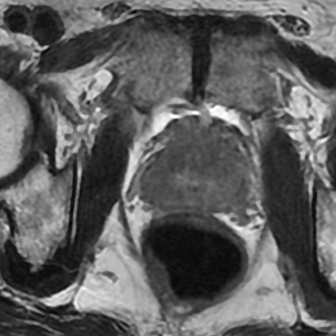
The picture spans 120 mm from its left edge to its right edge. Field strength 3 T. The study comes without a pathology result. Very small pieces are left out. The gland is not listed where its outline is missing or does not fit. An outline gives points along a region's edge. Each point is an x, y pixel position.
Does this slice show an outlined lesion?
Yes, one.
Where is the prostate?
Outline 186,114 222,116 247,130 260,172 249,210 159,217 134,202 130,178 141,154.
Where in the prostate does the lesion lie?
In the right side of the gland, crossing the midline.
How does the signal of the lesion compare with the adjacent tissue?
Mildly hypointense.
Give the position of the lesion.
Outline 188,131 229,139 235,145 233,159 212,171 176,175 172,196 162,203 148,202 137,186 140,168 151,159 169,164 166,145.
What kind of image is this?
T2-weighted prostate MRI, transverse slice.
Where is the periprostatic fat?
Outline 180,92 195,102 212,100 240,108 255,116 264,129 261,169 256,167 251,153 250,140 239,126 217,116 187,115 175,120 150,143 135,169 130,184 130,200 125,200 121,194 122,172 128,147 140,119 153,104.